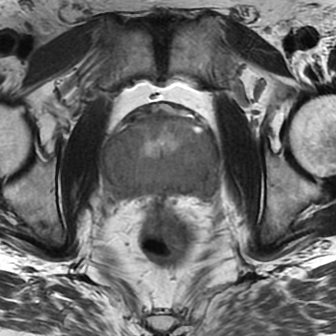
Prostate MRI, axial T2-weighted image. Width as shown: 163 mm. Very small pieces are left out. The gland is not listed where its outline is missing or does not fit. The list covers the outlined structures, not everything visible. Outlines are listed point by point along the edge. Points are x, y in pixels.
- The slice passes through the prostate at the mid-gland.
- Position of the prostate gland: outline 138,116 195,119 205,128 221,175 211,199 127,196 111,188 102,164 102,143.
- Periprostatic fat: outline 141,78 162,89 173,83 186,83 210,92 216,103 220,149 209,128 188,108 169,97 138,107 122,121 111,137 103,138 104,119 111,101 125,85. It lies anterior to the gland. In the midline the fat in front of the gland is 4 mm thick.
- The lesion lies in the gland on both sides of the midline: outline 141,119 162,125 160,137 139,150 158,161 178,148 167,130 169,121 200,128 214,163 214,186 206,193 132,194 120,189 107,167 107,146 123,127. It measures 55 x 36 mm. It occupies about 75% of the gland on this slice.
- The gland measures 58 mm transverse by 40 mm anteroposterior on this slice.